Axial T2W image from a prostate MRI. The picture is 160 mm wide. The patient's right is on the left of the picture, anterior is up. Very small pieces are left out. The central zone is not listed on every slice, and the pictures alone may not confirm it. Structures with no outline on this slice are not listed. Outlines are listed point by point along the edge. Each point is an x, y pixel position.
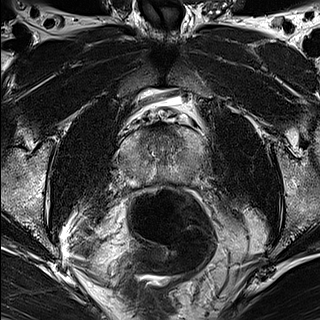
{"peripheral zone": "right outline 140,131 144,133 141,142 141,153 157,166 156,173 148,183 133,181 127,175 120,160 121,147 124,140 128,135; left outline 180,127 198,134 206,143 207,155 197,177 189,182 172,165 183,148 183,137 178,133", "transition zone (TZ)": "outline 156,131 170,131 180,138 182,150 176,158 152,160 145,157 143,139 149,132", "anterior fibromuscular stroma (AFMS)": "outline 158,122 169,122 176,129 158,130 153,132 146,132 144,130 144,126", "gland size": "43 x 31 mm (transverse x anteroposterior)", "peripheral zone signal": "hyperintense to the transition zone"}